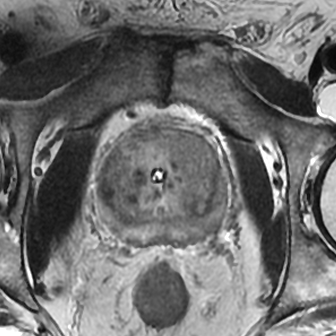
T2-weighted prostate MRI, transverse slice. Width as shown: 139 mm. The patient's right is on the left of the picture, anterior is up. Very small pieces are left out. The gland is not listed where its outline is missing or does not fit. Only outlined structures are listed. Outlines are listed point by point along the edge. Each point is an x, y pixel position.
Level: mid-gland. Position of the prostate: outline 147,123 195,129 212,143 226,172 229,204 224,224 211,238 190,247 136,248 105,226 97,187 109,152 123,132. Position of the central gland: outline 151,128 193,132 216,152 213,196 189,219 130,222 102,195 103,177 119,146. The periprostatic adipose tissue is at outline 142,99 151,100 159,106 193,108 210,115 222,126 237,162 242,211 237,208 231,185 209,140 194,129 163,124 133,127 118,138 104,167 98,188 99,206 95,204 92,166 96,138 119,108 128,102. It lies anterior to and on both sides of the gland. Its area is about 0.3 times that of the gland on this slice. No lesion is outlined on this slice.